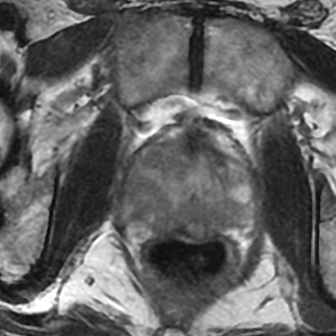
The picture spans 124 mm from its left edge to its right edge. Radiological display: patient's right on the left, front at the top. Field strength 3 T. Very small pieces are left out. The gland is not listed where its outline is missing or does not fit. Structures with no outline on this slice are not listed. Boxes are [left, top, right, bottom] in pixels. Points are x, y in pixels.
{"study": "Axial T2-weighted MRI of the prostate", "level": "mid-gland", "prostate gland": "box [114, 127, 259, 265]", "periprostatic fat": "(204, 107); anterior to the gland; 0.4 times the gland's area", "lesion": "gland on both sides of the midline, in 2 parts on this slice; box [123, 173, 256, 239]; box [142, 132, 197, 179]; about 50% of the gland's cross-section; mildly hypointense to the adjacent tissue", "gland size": "53 x 51 mm (transverse x anteroposterior)"}